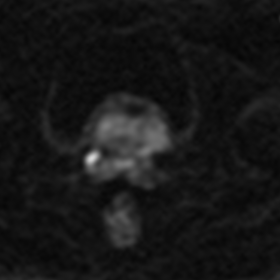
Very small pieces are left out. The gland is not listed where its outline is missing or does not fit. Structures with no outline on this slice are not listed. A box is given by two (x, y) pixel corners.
Prostate MRI, high b-value DWI (b = 1500). Position of the prostate: box (64, 101)-(180, 195). The lesion (right posterior gland): box (74, 140)-(125, 186).